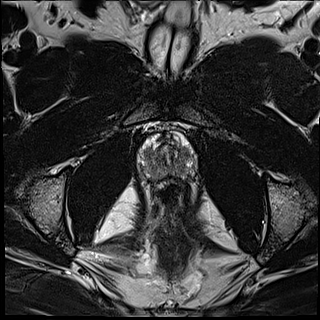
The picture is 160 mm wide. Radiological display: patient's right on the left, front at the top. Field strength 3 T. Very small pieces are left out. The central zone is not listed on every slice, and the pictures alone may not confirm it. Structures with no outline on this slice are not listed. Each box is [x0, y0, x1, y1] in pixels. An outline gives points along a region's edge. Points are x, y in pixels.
T2-weighted prostate MRI, transverse slice. The peripheral zone (PZ) is at outline 171,132 181,132 198,153 196,172 189,178 179,175 167,175 160,181 149,181 143,178 138,168 139,147 154,135 159,143 156,151 156,159 162,168 170,169 180,160 181,147 176,137. The transition zone (TZ) is at box [156, 143, 180, 168]. The anterior fibromuscular stroma is at box [157, 132, 177, 144]. On this slice the prostate is 30 mm wide and 24 mm front to back. The transition zone makes up about 20% of the gland's cross-section.